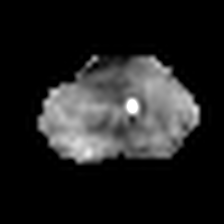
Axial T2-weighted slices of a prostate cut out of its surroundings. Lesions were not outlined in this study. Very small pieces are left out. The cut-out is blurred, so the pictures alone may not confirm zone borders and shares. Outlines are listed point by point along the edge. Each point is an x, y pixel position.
Picture 1. Position of the peripheral zone: outline (163, 68) (172, 69) (199, 107) (199, 124) (170, 158) (121, 155) (96, 164) (77, 163) (60, 157) (38, 129) (49, 91) (62, 83) (74, 85) (76, 117) (83, 125) (100, 131) (153, 131) (170, 125) (172, 86) (162, 75).
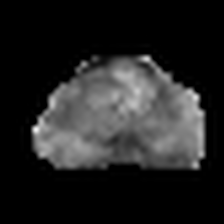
Picture 2. Position of the peripheral zone: outline (164, 73) (199, 96) (205, 116) (205, 152) (198, 168) (144, 169) (137, 164) (111, 164) (104, 169) (57, 169) (33, 151) (33, 128) (48, 107) (49, 96) (73, 79) (75, 86) (65, 97) (65, 111) (75, 118) (79, 131) (112, 142) (136, 142) (160, 130) (172, 117) (172, 97) (162, 80).
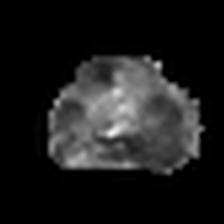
Picture 3. Peripheral zone: outline (174, 85) (199, 102) (203, 128) (199, 156) (182, 168) (170, 174) (153, 174) (146, 169) (63, 169) (49, 156) (49, 112) (57, 101) (84, 147) (97, 153) (129, 153) (159, 141) (172, 123).
- The central gland accounts for about 55% of the outlined gland volume.
- The peripheral zone accounts for about 45% of the outlined gland volume.